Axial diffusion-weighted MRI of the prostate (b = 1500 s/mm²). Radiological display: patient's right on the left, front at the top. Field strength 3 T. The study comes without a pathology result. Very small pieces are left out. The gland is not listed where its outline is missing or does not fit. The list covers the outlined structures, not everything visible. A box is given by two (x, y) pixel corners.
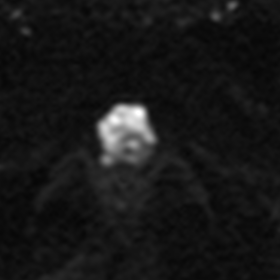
{"prostate": "box (77, 83)-(174, 183)", "lesion": "gland on both sides of the midline, in 2 parts on this slice; box (89, 140)-(119, 174); box (95, 95)-(162, 147); about 40% of the gland's cross-section; markedly hyperintense to the adjacent tissue"}